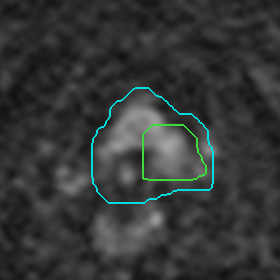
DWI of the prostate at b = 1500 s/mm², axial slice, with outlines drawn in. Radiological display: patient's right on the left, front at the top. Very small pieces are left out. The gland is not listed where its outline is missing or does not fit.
Outlines: The cyan line outlines the prostate. Outlined in green: a lesion in the left side of the gland, crossing the midline.
Relative to the tissue around it, the lesion is hyperintense.